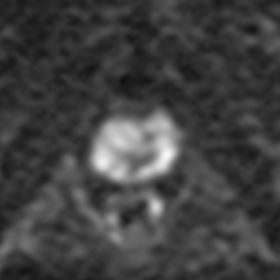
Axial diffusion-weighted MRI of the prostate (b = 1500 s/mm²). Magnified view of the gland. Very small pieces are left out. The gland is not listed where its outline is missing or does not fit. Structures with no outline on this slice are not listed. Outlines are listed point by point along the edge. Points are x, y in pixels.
The prostate gland is at outline 153,100 176,100 187,115 183,169 150,193 97,189 81,169 85,129 105,109. No lesion is outlined on this slice.